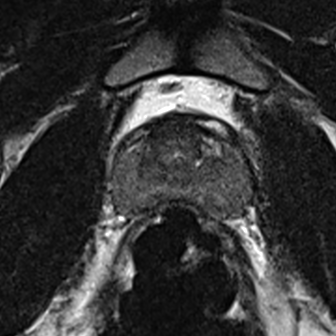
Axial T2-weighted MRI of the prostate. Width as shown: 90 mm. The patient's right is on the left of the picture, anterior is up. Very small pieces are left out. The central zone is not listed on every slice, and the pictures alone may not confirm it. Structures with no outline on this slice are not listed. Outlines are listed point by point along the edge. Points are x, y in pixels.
Findings: The peripheral zone (PZ) is at outline 136,138 147,144 143,170 156,184 167,187 212,185 220,173 221,160 210,152 207,138 231,144 249,168 251,200 229,218 212,216 183,198 169,198 129,213 119,201 113,176 119,166 119,151. The transition zone is at outline 155,138 203,142 211,156 199,166 164,166 146,156. Position of the central zone (CZ): outline 148,157 158,166 201,166 213,157 219,157 220,174 211,185 168,187 157,183 143,171 141,161. The anterior fibromuscular stroma (AFMS) is at outline 173,125 199,127 208,138 198,142 151,138 153,129. On this slice the prostate is 37 mm wide and 25 mm front to back. The transition zone makes up about 15% of the gland's cross-section.